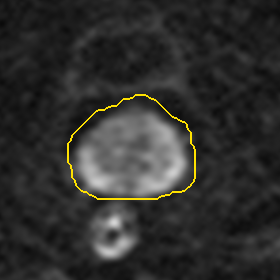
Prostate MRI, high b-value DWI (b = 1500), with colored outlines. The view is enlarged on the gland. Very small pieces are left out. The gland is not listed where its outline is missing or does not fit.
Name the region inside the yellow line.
The prostate gland.